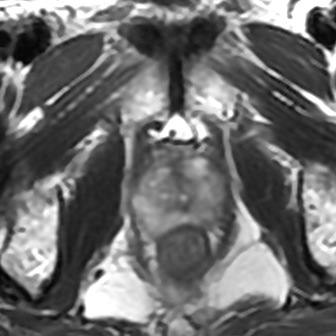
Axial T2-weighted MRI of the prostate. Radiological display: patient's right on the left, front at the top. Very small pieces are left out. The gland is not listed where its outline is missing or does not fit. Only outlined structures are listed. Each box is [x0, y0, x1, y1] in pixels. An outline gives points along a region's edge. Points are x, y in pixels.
Prostate gland: box [131, 147, 233, 240]. Central gland: box [154, 168, 194, 215]. Periprostatic fat: outline 170,107 185,107 206,117 217,134 215,145 209,149 199,145 146,149 140,143 140,132. It lies anterior to the gland. Fat-to-gland area ratio on this slice: about 0.3. The lesion is in the left peripheral zone, at box [191, 170, 226, 231]. The central gland makes up about 20% of the gland's cross-section.